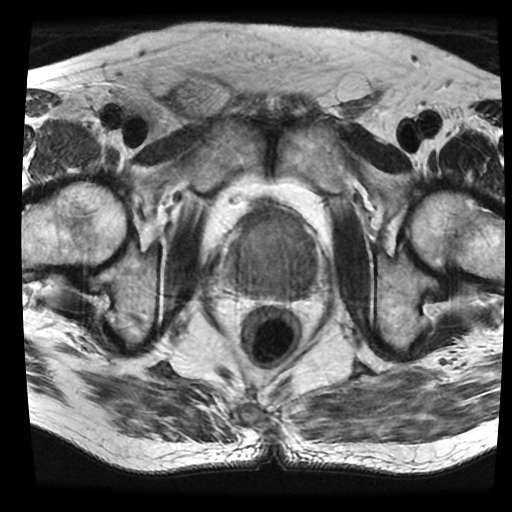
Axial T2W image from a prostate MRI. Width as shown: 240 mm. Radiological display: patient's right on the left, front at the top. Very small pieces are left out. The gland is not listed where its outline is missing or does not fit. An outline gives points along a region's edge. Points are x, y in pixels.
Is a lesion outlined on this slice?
Yes, two separate areas.
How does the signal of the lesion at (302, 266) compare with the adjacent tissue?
Mildly hypointense.
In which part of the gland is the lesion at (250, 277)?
In the right side of the gland.
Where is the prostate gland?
Outline 271,200 301,208 319,227 328,248 331,285 299,309 231,301 215,285 221,240 245,213.
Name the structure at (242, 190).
The periprostatic fat.
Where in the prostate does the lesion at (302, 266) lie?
In the left side of the gland.